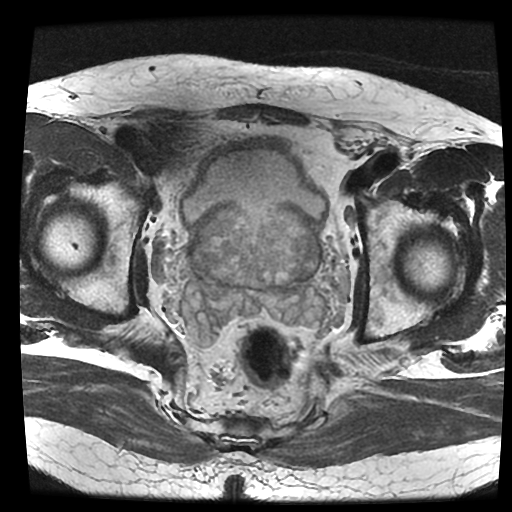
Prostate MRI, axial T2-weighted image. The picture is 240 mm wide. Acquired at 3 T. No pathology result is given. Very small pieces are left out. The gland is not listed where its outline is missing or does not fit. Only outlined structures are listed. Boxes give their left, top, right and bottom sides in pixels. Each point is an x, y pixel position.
Level: base. Prostate: box left=188, top=201, right=324, bottom=293. The central gland is at (228, 246). No lesion is outlined on this slice. On this slice the prostate is 64 mm wide and 43 mm front to back.